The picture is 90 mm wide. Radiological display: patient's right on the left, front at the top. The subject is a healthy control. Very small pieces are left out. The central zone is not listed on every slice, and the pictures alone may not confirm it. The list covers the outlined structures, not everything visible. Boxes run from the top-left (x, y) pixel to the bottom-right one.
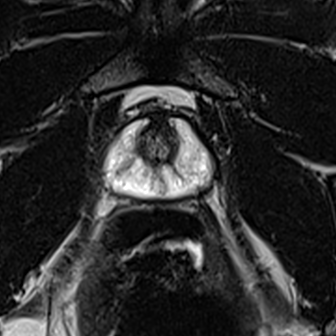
{"study": "Axial T2W image from a prostate MRI", "peripheral zone": "box (102, 118) to (214, 200)", "transition zone (TZ)": "box (133, 120) to (182, 167)", "anterior fibromuscular stroma": "box (149, 114) to (171, 122)", "gland size": "30 x 23 mm (transverse x anteroposterior)", "transition zone share": "about 25% of the gland's area", "peripheral zone signal": "hyperintense to the transition zone"}